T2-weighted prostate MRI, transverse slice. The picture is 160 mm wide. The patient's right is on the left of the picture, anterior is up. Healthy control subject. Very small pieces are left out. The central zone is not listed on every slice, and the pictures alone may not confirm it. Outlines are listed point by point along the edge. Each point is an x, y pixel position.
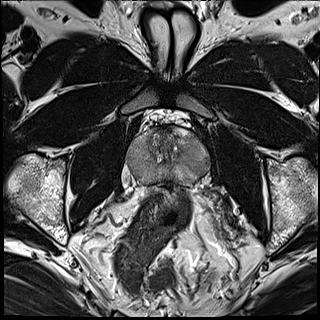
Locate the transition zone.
Outline 156,131 169,131 181,140 183,144 181,157 172,163 156,162 148,148 149,140.
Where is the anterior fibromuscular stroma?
Outline 162,125 171,126 171,130 162,130 156,127.
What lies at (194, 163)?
The peripheral zone (PZ).